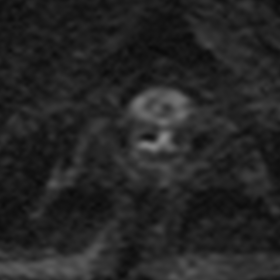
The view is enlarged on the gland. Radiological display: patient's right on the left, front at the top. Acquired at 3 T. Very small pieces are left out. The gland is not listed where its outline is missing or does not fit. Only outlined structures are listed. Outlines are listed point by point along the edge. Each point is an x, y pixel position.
Axial diffusion-weighted MRI of the prostate (b = 1500 s/mm²). Prostate: outline 164,74 206,94 206,120 185,135 125,134 118,126 118,98 139,77. This slice has no outlined lesion.